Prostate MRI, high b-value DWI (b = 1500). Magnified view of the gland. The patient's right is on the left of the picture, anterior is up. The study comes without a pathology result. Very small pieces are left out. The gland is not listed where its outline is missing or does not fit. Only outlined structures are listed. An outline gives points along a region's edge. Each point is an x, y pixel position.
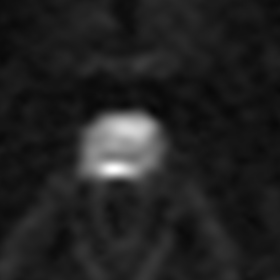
The prostate is at outline 133,93 177,126 178,157 165,180 138,202 94,202 70,178 70,138 97,100. The lesion is in the gland on both sides of the midline, in 2 parts on this slice, at outline 110,110 138,110 161,128 161,140 154,147 141,148 116,148 105,142 98,135 97,125; outline 113,151 133,152 141,166 134,185 97,184 97,154. It occupies about 35% of the gland on this slice. It is markedly hyperintense to the adjacent prostate tissue.